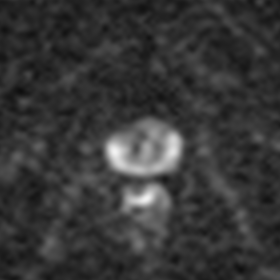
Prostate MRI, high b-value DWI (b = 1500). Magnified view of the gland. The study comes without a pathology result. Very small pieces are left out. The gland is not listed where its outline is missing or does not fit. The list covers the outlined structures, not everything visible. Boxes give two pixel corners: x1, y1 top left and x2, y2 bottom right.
{"prostate": "box x1=95 y1=104 x2=191 y2=184", "lesion": "none outlined"}